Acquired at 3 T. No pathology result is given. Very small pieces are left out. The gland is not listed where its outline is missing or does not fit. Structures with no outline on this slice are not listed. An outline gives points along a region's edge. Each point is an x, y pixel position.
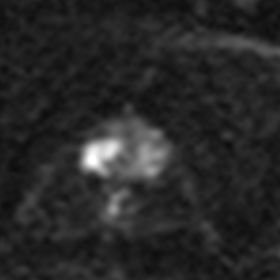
- Axial diffusion-weighted MRI of the prostate (b = 1500 s/mm²).
- Position of the prostate: outline 124,96 135,96 171,128 179,159 169,183 121,187 77,175 77,139.
- The lesion is in the right side of the gland, at outline 105,129 129,130 134,151 110,172 85,172 79,145. It takes up about 25% of the gland's cross-section. It is markedly hyperintense to the adjacent prostate tissue.